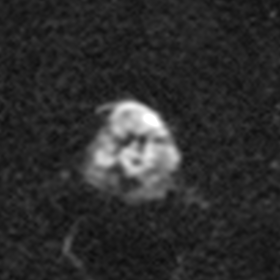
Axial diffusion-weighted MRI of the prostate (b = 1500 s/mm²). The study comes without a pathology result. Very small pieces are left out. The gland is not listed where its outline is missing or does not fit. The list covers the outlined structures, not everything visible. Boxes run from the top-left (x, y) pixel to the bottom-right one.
Findings: Prostate gland: box (73, 97) to (185, 201). The lesion (anterior gland on both sides of the midline): box (95, 105) to (169, 168). It occupies about 30% of the gland on this slice. It is hyperintense to the adjacent prostate tissue.